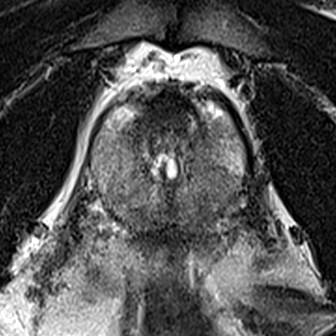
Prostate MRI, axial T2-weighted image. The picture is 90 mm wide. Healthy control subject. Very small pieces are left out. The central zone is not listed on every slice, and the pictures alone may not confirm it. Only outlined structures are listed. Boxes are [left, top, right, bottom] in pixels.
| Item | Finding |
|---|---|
| Peripheral zone (PZ) | right box [91, 104, 165, 231]; left box [178, 98, 246, 225] |
| Transition zone | box [138, 112, 203, 186] |
| Anterior fibromuscular stroma (AFMS) | box [147, 98, 193, 112] |
| Gland size | 42 x 36 mm (transverse x anteroposterior) |
| Peripheral zone signal | hyperintense to the transition zone |